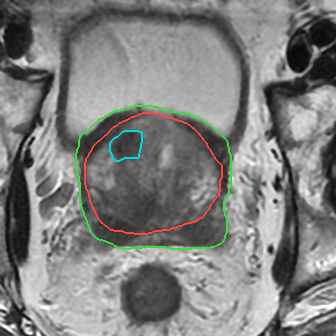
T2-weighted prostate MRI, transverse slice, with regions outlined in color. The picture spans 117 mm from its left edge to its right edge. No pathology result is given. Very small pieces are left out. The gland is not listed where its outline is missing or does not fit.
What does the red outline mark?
The central gland.
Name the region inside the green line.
The prostate.
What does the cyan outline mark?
A lesion in the right anterior central gland.
Level: base. The lesion is hypointense to the adjacent prostate tissue. The central gland makes up about 70% of the gland's cross-section.